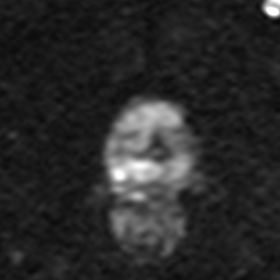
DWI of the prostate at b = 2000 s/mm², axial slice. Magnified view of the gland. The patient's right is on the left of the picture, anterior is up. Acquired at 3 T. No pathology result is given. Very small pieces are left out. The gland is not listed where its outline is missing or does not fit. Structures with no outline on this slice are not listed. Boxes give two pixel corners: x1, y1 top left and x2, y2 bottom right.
- Prostate: box x1=84 y1=80 x2=217 y2=216.
- The lesion lies in the right side of the gland, crossing the midline, in 2 parts on this slice: box x1=99 y1=148 x2=174 y2=198; box x1=117 y1=94 x2=192 y2=137. It takes up about 40% of the gland's cross-section. It is markedly hyperintense to the adjacent prostate tissue.